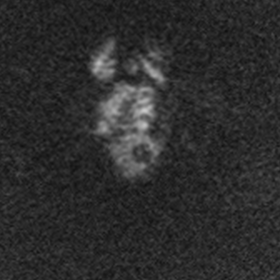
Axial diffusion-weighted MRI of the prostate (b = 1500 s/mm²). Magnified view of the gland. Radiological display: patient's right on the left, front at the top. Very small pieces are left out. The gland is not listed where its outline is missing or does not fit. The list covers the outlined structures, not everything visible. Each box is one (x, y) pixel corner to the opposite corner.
The prostate gland is at box (85, 67) to (168, 182). The lesion (gland on both sides of the midline): box (92, 79) to (155, 140). It takes up about 40% of the gland's cross-section. It is hyperintense to the adjacent prostate tissue.